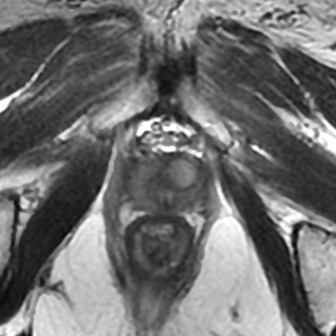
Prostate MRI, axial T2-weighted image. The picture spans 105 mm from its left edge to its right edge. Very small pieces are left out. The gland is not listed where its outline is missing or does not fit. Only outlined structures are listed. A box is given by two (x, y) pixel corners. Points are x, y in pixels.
- Position of the prostate gland: box (123, 149)-(216, 221).
- The central gland is at (178, 183).
- Position of the periprostatic adipose tissue: (171, 130). It is outlined anterior to the prostate. In the midline the fat in front of the gland is 10 mm thick. Its area is about 0.5 times that of the gland on this slice.
- This slice has no outlined lesion.
- The gland measures 29 mm transverse by 22 mm anteroposterior on this slice.